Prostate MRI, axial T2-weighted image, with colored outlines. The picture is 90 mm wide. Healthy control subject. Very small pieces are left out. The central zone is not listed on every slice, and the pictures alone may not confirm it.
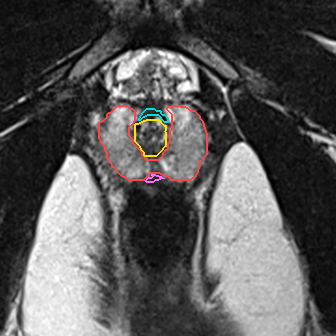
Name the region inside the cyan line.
The anterior fibromuscular stroma (AFMS).
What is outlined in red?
The peripheral zone.
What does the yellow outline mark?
The transition zone (TZ).
The gland measures 29 mm transverse by 21 mm anteroposterior on this slice. The peripheral zone is hyperintense to the transition zone.